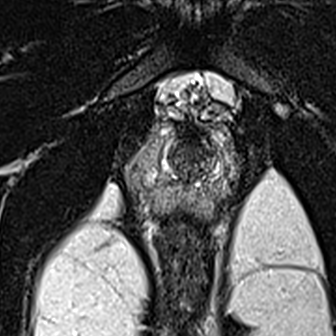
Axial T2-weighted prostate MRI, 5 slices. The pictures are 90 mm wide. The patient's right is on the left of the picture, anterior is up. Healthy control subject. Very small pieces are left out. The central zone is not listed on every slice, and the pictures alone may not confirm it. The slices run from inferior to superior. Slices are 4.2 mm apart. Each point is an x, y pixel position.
Picture 1. The anterior fibromuscular stroma is at (188, 126).
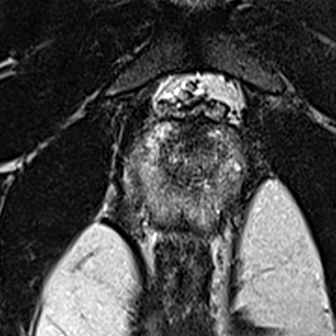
Picture 2. Anterior fibromuscular stroma: (185, 128).
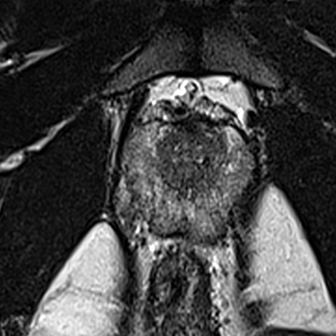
Picture 3. Position of the anterior fibromuscular stroma: (205, 125).
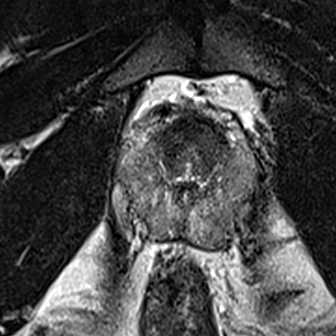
Picture 4. The anterior fibromuscular stroma is at (186, 123).
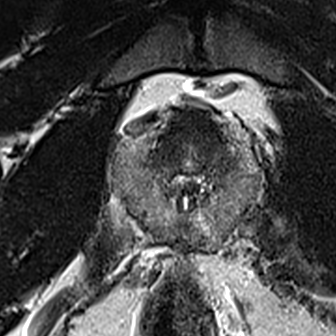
Picture 5. Anterior fibromuscular stroma: (181, 120).
- At its widest the gland measures about 37 mm transverse by 35 mm anteroposterior.
- The transition zone accounts for about 25% of the outlined gland volume.